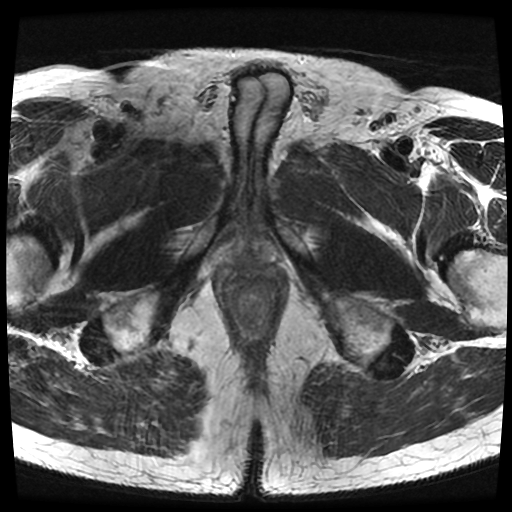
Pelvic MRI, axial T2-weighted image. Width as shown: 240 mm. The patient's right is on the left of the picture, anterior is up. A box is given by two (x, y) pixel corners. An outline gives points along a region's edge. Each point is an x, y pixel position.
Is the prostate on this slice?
No. The slice lies below the apex of the gland.